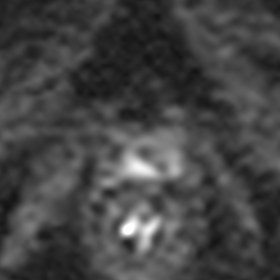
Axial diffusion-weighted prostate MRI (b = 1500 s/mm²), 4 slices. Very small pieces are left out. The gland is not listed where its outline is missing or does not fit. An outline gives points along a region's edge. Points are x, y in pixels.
Picture 1. Prostate: outline 144,108 173,114 195,131 202,174 189,191 164,191 148,200 103,194 101,142 111,128. The lesion (right side of the gland, crossing the midline): outline 125,139 150,144 166,174 150,186 126,186 114,171 115,150.
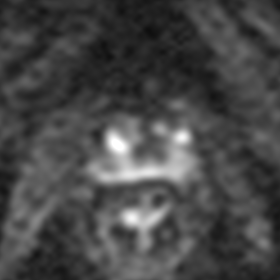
Picture 2. Prostate: outline 94,100 154,100 195,118 210,133 205,189 111,199 85,194 75,184 75,133. The lesion lies in the right side of the gland: outline 110,112 130,117 130,128 139,139 139,155 132,163 112,163 92,147 97,119.
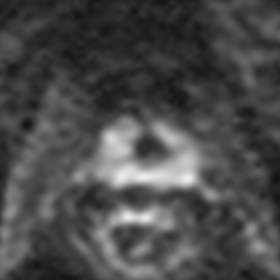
Picture 3. Position of the prostate: outline 137,104 177,109 210,133 214,166 195,185 85,185 75,179 80,132 103,109. The lesion lies in the right side of the gland: outline 106,131 145,136 147,155 142,165 129,172 115,172 102,166 93,152 93,142.
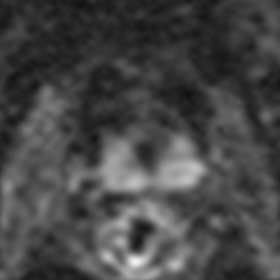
Picture 4. Prostate: outline 130,104 163,108 206,137 216,159 216,185 200,204 154,209 92,198 88,137.
The prostate has its largest area on picture 2. The lesion is in the right side of the gland, on pictures 1 to 3; markedly hyperintense to the adjacent tissue on picture 1.